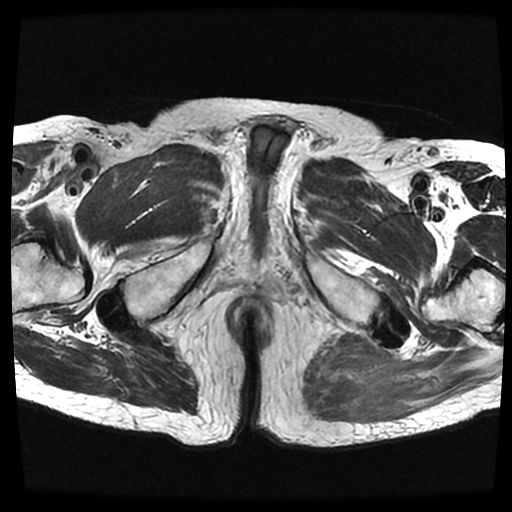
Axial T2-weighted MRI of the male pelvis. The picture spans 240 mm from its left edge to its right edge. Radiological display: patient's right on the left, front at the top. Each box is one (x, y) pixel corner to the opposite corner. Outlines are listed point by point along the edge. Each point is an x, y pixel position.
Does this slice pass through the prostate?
The prostate is not on this slice. The slice lies below the apex of the gland.